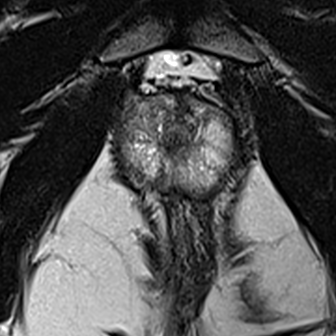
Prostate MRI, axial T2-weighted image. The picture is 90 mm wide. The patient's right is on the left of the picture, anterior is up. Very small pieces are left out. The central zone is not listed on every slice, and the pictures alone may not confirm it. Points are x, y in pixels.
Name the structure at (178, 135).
The transition zone.
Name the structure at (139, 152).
The peripheral zone.
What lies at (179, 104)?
The anterior fibromuscular stroma (AFMS).